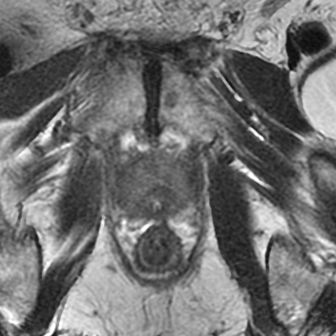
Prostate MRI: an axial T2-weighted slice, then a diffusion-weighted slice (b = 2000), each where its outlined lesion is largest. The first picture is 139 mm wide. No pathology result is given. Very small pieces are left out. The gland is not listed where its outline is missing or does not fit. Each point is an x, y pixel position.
T2: lesion at (135, 170).
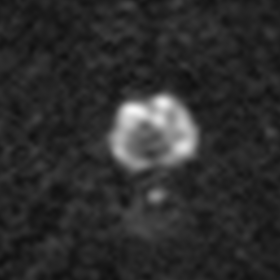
DWI: lesion at (168, 115).
The lesion outlined on T2 is in the right side of the gland and measures 25 x 12 mm. The lesion outlined on DWI is in the gland on both sides of the midline.